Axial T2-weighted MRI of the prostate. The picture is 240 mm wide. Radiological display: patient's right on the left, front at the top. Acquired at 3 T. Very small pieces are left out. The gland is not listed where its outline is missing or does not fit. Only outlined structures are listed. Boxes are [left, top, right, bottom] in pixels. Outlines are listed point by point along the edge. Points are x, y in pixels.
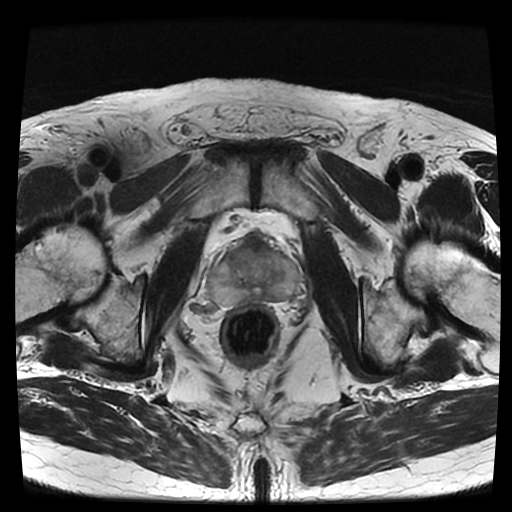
Level: mid-gland. Position of the prostate gland: box [203, 233, 298, 309]. Position of the central gland: box [227, 251, 287, 288]. Periprostatic fat: outline 229,205 246,205 253,209 272,205 297,218 305,238 305,271 300,272 290,259 271,248 262,236 251,233 228,246 209,265 203,273 195,300 181,301 194,274 198,246 206,234 209,218. It is outlined anterior to and on both sides of the prostate. The lesion is in the anterior gland on both sides of the midline, at outline 248,237 258,237 266,242 268,244 266,251 245,252 238,257 236,262 229,263 227,252 233,250 239,243 245,241. Size on this slice: 20 x 9 mm. Relative to the tissue around it, it is hypointense. The central gland makes up about 35% of the gland's cross-section.